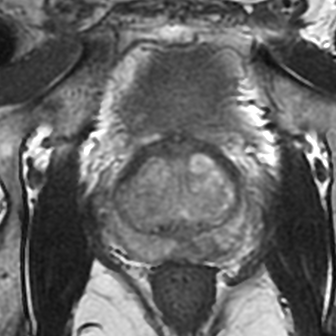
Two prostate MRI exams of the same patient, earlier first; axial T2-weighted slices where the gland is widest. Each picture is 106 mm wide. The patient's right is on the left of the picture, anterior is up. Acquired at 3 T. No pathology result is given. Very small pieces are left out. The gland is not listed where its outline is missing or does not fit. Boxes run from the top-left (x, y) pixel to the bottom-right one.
Prostate gland: box (100, 135) to (252, 264).
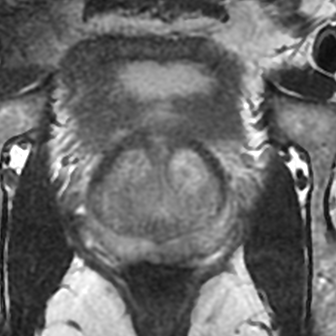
Position of the prostate gland: box (78, 126) to (235, 262).
{"gland cross-section": "48 x 41 mm, then 50 x 43 mm (transverse x anteroposterior)"}